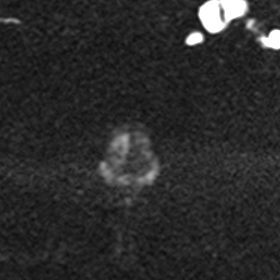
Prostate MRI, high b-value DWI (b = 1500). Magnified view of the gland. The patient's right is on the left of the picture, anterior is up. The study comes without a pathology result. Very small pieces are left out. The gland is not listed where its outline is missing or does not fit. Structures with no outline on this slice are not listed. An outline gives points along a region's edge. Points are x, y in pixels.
The prostate is at outline (125, 122) (147, 122) (153, 126) (165, 160) (165, 175) (152, 191) (109, 192) (102, 187) (96, 176) (96, 151) (111, 129). No lesion is outlined on this slice.